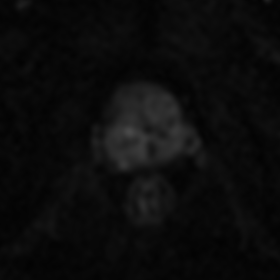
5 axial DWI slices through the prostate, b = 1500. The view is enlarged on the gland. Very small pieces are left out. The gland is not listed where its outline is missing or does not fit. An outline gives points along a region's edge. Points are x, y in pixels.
Picture 1. Prostate gland: outline 143,68 158,68 185,88 208,128 208,154 198,174 184,184 138,194 103,194 92,187 82,166 82,116 109,75. The lesion (gland on both sides of the midline): outline 120,107 147,124 188,118 195,129 195,153 170,171 134,181 106,177 99,170 92,136 96,125.
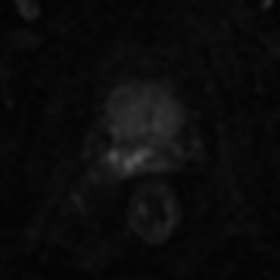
Picture 2. Position of the prostate gland: outline 117,71 161,71 185,88 198,105 212,143 208,171 190,181 164,181 134,194 103,194 92,187 85,171 85,137 99,92. The lesion (right posterior gland): outline 113,138 144,141 155,146 151,164 134,181 109,177 96,164 96,155.
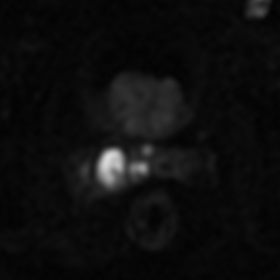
Picture 3. The lesion lies in the prostate region, across the midline: outline 105,144 122,144 135,152 132,176 110,191 94,191 89,165.
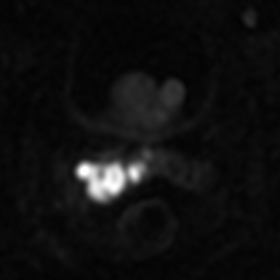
Picture 4. The lesion (prostate region, across the midline): outline 76,158 134,161 148,165 149,177 137,191 117,198 108,207 90,204 72,183 72,162.
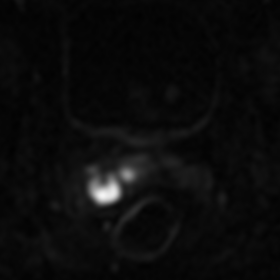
Picture 5. The lesion lies in the prostate region, mostly right of the midline: outline 86,168 122,173 122,196 115,207 96,208 85,202 82,176.
Summary: The lesion: right side of the gland, crossing the midline, outlined on pictures 1 to 5, largest on picture 1; hyperintense to the adjacent tissue on picture 1.